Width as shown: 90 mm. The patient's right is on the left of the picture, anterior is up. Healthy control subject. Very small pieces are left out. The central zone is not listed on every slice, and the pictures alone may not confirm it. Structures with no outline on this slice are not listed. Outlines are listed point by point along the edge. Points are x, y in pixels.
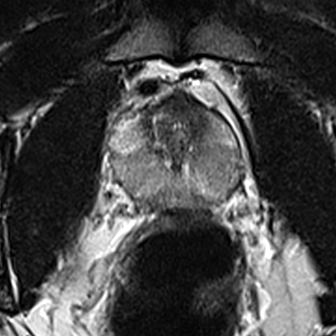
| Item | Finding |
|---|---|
| Study | T2-weighted prostate MRI, transverse slice |
| Peripheral zone (PZ) | outline 142,112 148,149 170,169 188,169 208,147 214,114 236,139 241,181 224,199 212,199 182,179 139,203 114,177 113,156 118,127 |
| Transition zone (TZ) | outline 153,109 210,112 209,148 189,168 167,168 147,145 142,117 |
| Anterior fibromuscular stroma | outline 167,98 185,98 202,106 202,109 172,110 169,108 155,108 156,104 |
| Gland size | 35 x 31 mm (transverse x anteroposterior) |
| Peripheral zone signal | hyperintense to the transition zone |